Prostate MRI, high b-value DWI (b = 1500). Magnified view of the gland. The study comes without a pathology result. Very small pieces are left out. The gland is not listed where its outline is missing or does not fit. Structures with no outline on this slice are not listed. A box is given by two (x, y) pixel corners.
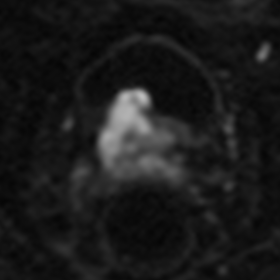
The prostate gland is at box (90, 79)-(196, 192). The lesion lies in the right side of the gland: box (97, 90)-(151, 165). It occupies about 25% of the gland on this slice. Relative to the tissue around it, it is markedly hyperintense.